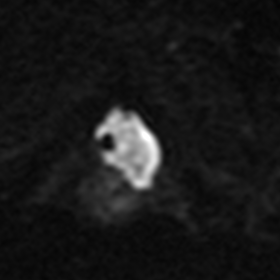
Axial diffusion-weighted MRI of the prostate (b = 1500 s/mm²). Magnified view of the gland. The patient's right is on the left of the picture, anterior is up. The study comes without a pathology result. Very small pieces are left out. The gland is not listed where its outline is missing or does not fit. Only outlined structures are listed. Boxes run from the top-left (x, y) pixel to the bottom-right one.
{"prostate": "box (78, 99) to (165, 198)", "lesion": "gland on both sides of the midline; box (90, 107) to (160, 195); about 60% of the gland's cross-section"}